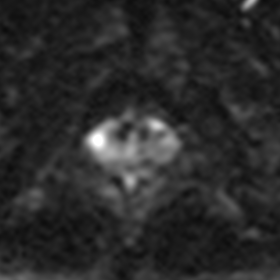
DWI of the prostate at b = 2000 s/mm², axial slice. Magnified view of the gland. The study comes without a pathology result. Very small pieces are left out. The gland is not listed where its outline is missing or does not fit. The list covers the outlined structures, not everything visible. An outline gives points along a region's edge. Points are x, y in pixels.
Findings: Prostate gland: outline 112,100 141,100 177,124 174,164 153,185 135,192 117,192 79,151 82,121. The lesion (right side of the gland): outline 95,116 118,116 122,120 123,135 137,150 137,161 129,169 109,169 91,151 87,131. It occupies about 30% of the gland on this slice. It is hyperintense to the adjacent prostate tissue.